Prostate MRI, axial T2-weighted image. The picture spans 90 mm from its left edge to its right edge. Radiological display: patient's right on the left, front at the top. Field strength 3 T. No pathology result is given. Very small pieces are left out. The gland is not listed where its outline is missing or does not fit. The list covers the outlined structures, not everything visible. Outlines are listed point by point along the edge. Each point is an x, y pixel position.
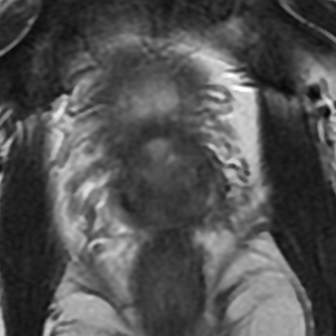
Prostate: outline 147,121 185,125 228,159 239,194 220,227 132,237 109,224 107,176. Periprostatic fat, in 2 parts: outline 60,94 91,100 104,115 112,156 105,209 119,233 119,239 85,241 73,256 60,230 42,146 44,115; outline 236,70 249,78 257,94 257,171 266,198 263,219 245,233 232,228 237,208 236,172 202,125 206,85 218,74. It lies on both sides of the gland. Its area is about 1.2 times that of the gland on this slice. The lesion (left side of the gland): outline 184,154 203,154 217,164 218,197 197,219 172,222 160,207 160,185 169,165. It measures 20 x 15 mm. It takes up about 25% of the gland's cross-section. On this slice the prostate is 35 mm wide and 30 mm front to back.